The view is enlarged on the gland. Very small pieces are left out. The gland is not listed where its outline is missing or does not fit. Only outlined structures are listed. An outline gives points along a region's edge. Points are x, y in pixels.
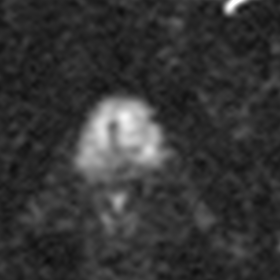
- Prostate MRI, high b-value DWI (b = 2000).
- Prostate gland: outline 103,87 144,91 167,106 179,145 177,164 157,172 126,172 109,183 86,183 72,174 68,138 84,98.
- The lesion is in the gland on both sides of the midline, at outline 100,97 141,101 161,125 157,149 144,158 122,158 112,149 111,129 110,145 91,150 82,140 82,126. It takes up about 45% of the gland's cross-section. It is hyperintense to the adjacent prostate tissue.